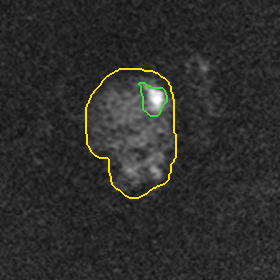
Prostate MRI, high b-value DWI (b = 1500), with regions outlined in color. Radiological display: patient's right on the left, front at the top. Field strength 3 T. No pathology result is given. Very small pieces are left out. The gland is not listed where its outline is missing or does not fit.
- The yellow line outlines the prostate gland.
- Outlined in green: a lesion in the left anterior gland.
Relative to the tissue around it, the lesion is markedly hyperintense.